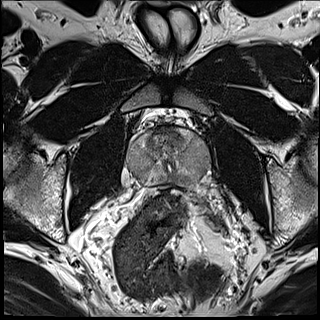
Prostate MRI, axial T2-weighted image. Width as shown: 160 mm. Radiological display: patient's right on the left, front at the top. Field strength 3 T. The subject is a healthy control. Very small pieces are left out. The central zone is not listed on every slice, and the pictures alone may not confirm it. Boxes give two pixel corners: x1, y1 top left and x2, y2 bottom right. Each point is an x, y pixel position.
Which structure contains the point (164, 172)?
The central zone (CZ).
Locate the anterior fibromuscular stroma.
Box x1=155 y1=127 x2=176 y2=134.
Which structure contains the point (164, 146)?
The transition zone.
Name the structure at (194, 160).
The peripheral zone.